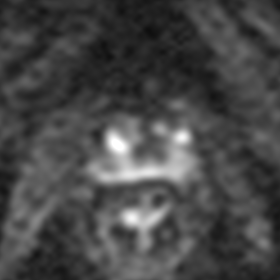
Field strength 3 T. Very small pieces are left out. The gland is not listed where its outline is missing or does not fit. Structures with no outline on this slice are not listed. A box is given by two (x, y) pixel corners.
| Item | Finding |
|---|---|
| Study | Axial diffusion-weighted MRI of the prostate (b = 1500 s/mm²) |
| Prostate gland | box (75, 100)-(210, 199) |
| Lesion | right side of the gland; box (93, 113)-(138, 163); hyperintense to the adjacent tissue |